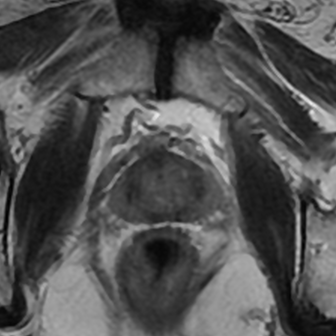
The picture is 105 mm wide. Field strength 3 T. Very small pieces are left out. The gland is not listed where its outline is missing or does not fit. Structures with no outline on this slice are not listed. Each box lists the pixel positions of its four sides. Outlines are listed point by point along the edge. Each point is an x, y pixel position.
T2-weighted prostate MRI, transverse slice. Level: mid-gland. Position of the prostate: box left=106, top=143, right=222, bottom=230. Position of the central gland: box left=132, top=149, right=204, bottom=218. Position of the periprostatic fat: outline (168, 96) (206, 99) (223, 110) (235, 197) (190, 141) (151, 137) (128, 149) (114, 162) (88, 200) (94, 131) (102, 105) (110, 99). It lies anterior to and on both sides of the gland. Fat-to-gland area ratio on this slice: about 1.0. The lesion is in the right central gland and peripheral zone, at box left=126, top=179, right=141, bottom=204. Size on this slice: 8 x 5 mm. Relative to the tissue around it, it is hypointense. The central gland makes up about 50% of the gland's cross-section.